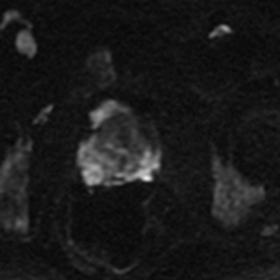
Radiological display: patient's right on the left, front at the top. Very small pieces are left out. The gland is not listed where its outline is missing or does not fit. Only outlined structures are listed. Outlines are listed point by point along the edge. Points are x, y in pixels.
Axial diffusion-weighted MRI of the prostate (b = 1500 s/mm²). The prostate is at outline (106, 94) (114, 94) (129, 102) (139, 102) (155, 118) (163, 132) (163, 149) (167, 155) (163, 185) (121, 187) (93, 193) (77, 181) (72, 167) (72, 135) (81, 128) (83, 106). The lesion lies in the posterior gland on both sides of the midline, in 2 parts on this slice: outline (85, 139) (90, 139) (109, 156) (113, 176) (103, 186) (94, 185) (81, 172) (79, 143); outline (138, 146) (149, 146) (156, 154) (154, 175) (145, 182) (132, 182) (123, 178) (137, 154). It occupies about 25% of the gland on this slice. It is markedly hyperintense to the adjacent prostate tissue.